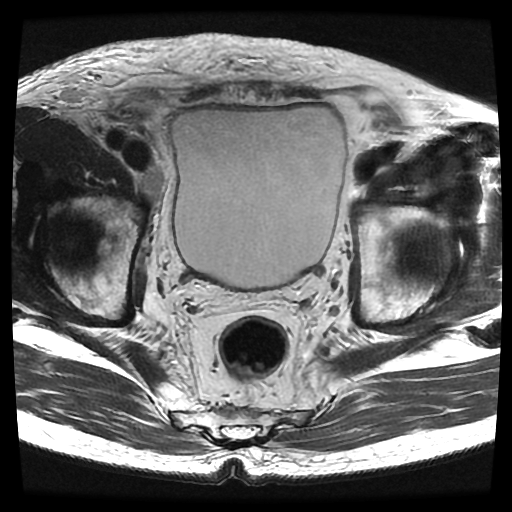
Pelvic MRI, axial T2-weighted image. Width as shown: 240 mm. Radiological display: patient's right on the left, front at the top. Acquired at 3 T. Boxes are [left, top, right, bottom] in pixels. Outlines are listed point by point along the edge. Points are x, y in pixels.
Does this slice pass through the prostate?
No. The slice lies above the base of the gland.